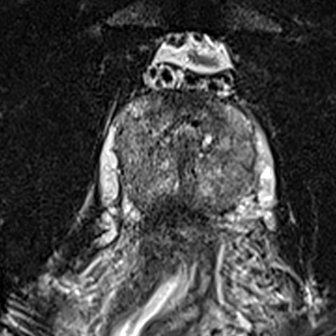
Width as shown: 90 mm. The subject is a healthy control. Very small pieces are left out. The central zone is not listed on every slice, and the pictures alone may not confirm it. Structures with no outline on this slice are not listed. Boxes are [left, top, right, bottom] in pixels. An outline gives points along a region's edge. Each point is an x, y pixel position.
- Prostate MRI, axial T2-weighted image.
- Peripheral zone (PZ): right part box [116, 97, 174, 209]; left part outline 212,103 232,105 250,128 252,171 230,208 205,202 194,188 197,179 210,174 226,145 226,124.
- Position of the transition zone: box [161, 112, 225, 170].
- The anterior fibromuscular stroma (AFMS) is at box [165, 93, 212, 110].
- On this slice the prostate is 36 mm wide and 31 mm front to back.
- About 25% of the gland's area here is transition zone.